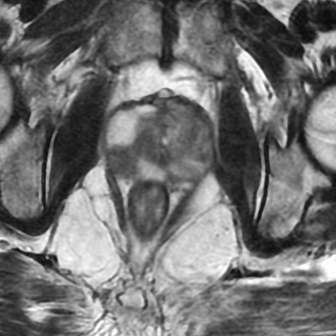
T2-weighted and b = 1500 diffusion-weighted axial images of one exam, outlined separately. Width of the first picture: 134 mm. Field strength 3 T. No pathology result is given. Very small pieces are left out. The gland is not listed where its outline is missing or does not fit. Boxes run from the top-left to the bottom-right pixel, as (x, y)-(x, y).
T2: lesion at box (107, 127)-(169, 178).
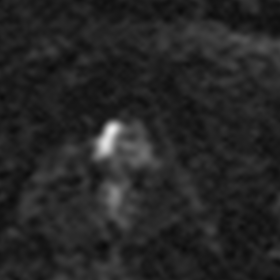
DWI: lesion at box (84, 111)-(126, 168).
The lesion outlined on T2 is in the right posterior peripheral zone and measures 25 x 17 mm. The lesion outlined on DWI is in the right side of the gland.